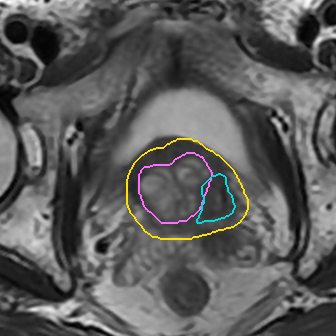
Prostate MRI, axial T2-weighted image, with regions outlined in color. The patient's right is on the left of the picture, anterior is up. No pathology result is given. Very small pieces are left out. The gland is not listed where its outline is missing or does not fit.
Outlines: Outlined in magenta: the central gland. The yellow line outlines the prostate. The cyan line outlines a lesion in the left side of the gland.
This slice is at the base. The lesion is hypointense to the adjacent prostate tissue. About 45% of the gland's area here is central gland.